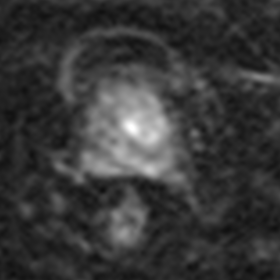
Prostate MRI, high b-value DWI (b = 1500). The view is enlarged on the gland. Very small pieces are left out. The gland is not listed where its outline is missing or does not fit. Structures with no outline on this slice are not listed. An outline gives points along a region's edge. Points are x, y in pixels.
Findings: Position of the prostate gland: outline (115, 70) (158, 74) (188, 111) (192, 156) (165, 183) (104, 180) (88, 176) (72, 160) (72, 112) (96, 81). No lesion is outlined on this slice.